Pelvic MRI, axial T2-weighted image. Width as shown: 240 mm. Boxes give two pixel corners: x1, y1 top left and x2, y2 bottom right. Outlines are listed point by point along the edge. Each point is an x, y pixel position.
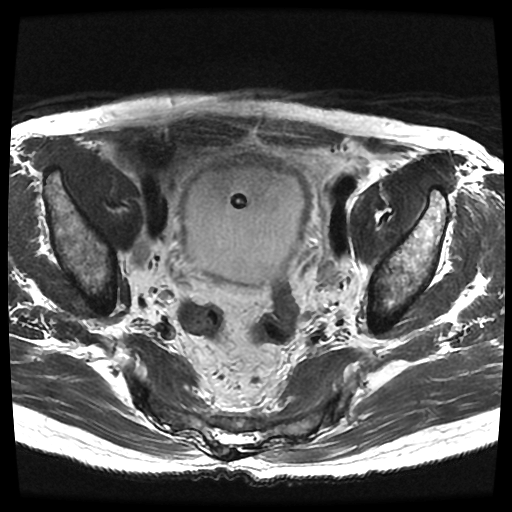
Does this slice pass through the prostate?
No. The slice is superior to the prostate base.